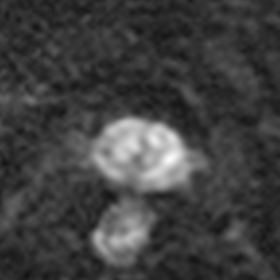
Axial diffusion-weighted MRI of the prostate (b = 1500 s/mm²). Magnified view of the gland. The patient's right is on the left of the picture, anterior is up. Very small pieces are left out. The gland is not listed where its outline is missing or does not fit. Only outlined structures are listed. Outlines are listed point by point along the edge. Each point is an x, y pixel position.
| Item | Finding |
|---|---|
| Prostate | outline 104,92 140,96 180,116 204,150 199,177 179,189 120,189 100,181 87,164 87,133 |
| Lesion | none outlined |